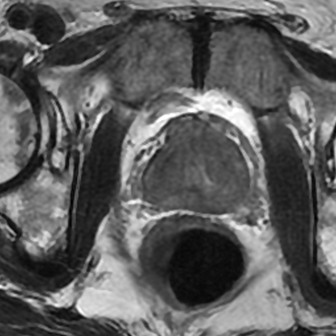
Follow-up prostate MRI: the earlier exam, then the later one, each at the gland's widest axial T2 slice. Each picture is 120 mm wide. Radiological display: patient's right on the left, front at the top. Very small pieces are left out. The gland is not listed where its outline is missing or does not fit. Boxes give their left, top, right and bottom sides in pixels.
Position of the prostate gland: box left=132, top=111, right=260, bottom=222.
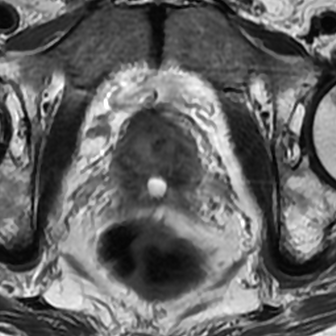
Prostate gland: box left=109, top=106, right=207, bottom=209.
The gland's cross-section is smaller on the later exam: 45 x 39 mm, then 35 x 37 mm (transverse x anteroposterior).